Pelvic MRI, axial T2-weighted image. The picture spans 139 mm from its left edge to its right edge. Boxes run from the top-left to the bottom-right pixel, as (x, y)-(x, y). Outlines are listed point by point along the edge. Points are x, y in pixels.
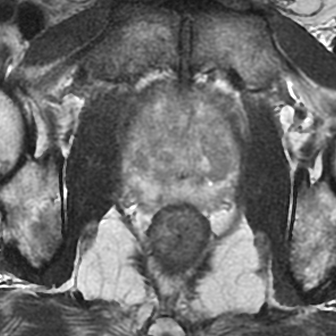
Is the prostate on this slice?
Yes.
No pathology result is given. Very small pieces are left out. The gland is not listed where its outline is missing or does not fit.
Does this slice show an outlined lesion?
Yes, one.
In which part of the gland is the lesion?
In the left central gland.
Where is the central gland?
Outline (162, 90) (215, 100) (224, 109) (242, 147) (239, 175) (209, 187) (149, 185) (136, 176) (120, 138) (136, 107).
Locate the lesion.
Outline (208, 131) (220, 132) (232, 150) (232, 171) (221, 182) (209, 182) (206, 179) (207, 159) (201, 149) (201, 139).
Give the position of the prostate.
Outline (163, 80) (209, 85) (233, 99) (251, 145) (248, 184) (234, 206) (211, 211) (181, 202) (144, 214) (121, 194) (112, 170) (117, 118) (146, 87).
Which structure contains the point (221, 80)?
The periprostatic fat.